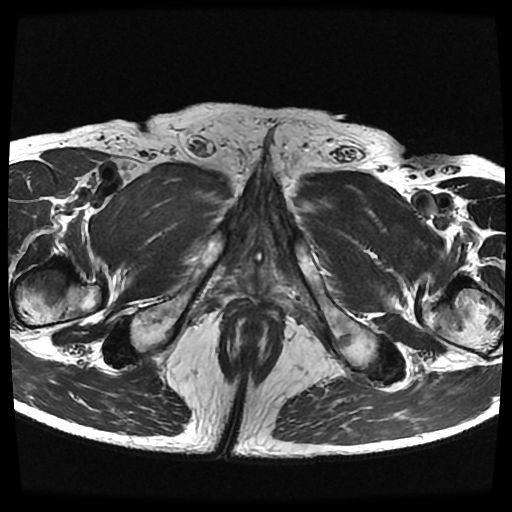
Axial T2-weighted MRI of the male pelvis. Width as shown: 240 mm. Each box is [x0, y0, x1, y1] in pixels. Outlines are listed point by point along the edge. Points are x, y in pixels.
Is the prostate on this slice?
No. The slice is inferior to the prostate apex.